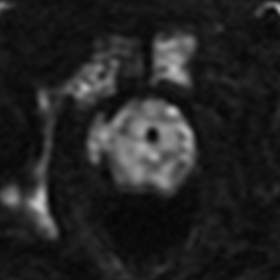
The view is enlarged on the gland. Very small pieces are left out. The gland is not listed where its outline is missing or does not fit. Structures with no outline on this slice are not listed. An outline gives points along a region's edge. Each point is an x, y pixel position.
Prostate MRI, high b-value DWI (b = 1500). Prostate gland: outline 126,92 179,96 201,130 201,170 191,188 176,201 120,198 105,188 83,164 86,118 105,99. The lesion (gland on both sides of the midline): outline 141,96 161,97 168,113 185,127 185,155 149,185 125,186 90,158 90,139 96,118 105,109. It occupies about 60% of the gland on this slice.